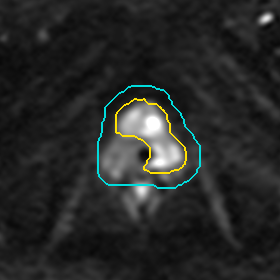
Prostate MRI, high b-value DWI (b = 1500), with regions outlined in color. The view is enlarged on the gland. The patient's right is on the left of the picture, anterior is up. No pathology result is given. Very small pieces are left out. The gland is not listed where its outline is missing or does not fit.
The cyan line outlines the prostate gland. The yellow line outlines a lesion in the gland on both sides of the midline.
The lesion is markedly hyperintense to the adjacent prostate tissue.